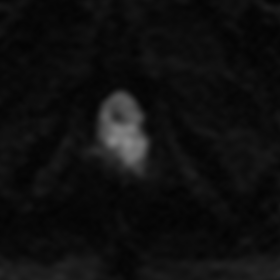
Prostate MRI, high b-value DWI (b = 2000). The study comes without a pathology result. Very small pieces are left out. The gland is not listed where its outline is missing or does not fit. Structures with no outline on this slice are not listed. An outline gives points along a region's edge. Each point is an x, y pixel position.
Findings: Position of the prostate gland: outline 106,81 141,85 148,102 155,133 155,182 149,187 112,173 87,134 87,100. The lesion is in the gland on both sides of the midline, at outline 119,118 145,119 149,162 139,171 118,170 96,136 101,126. It occupies about 40% of the gland on this slice. Relative to the tissue around it, it is markedly hyperintense.